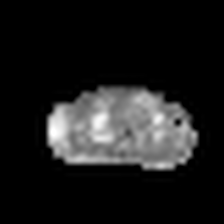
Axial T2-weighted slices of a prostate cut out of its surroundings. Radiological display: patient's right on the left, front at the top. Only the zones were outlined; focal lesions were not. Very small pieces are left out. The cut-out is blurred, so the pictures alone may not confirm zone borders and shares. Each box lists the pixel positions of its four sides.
Picture 1. Position of the central gland: box left=75, top=86, right=175, bottom=158.
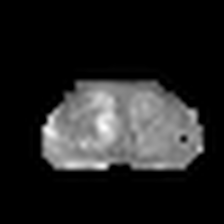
Picture 2. Central gland: box left=54, top=81, right=186, bottom=158.
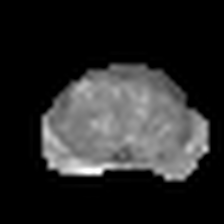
Picture 3. The central gland is at box left=53, top=64, right=192, bottom=158.
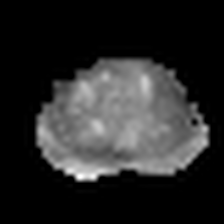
Picture 4. The central gland is at box left=48, top=58, right=192, bottom=164.
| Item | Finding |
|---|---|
| Central gland | about 70% of the outlined gland |